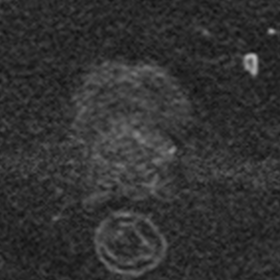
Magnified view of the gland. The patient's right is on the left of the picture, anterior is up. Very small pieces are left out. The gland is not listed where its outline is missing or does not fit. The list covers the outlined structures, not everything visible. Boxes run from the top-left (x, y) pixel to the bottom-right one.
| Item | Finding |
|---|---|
| Study | DWI of the prostate at b = 1500 s/mm², axial slice |
| Prostate | box (73, 59) to (197, 199) |
| Lesion | none outlined |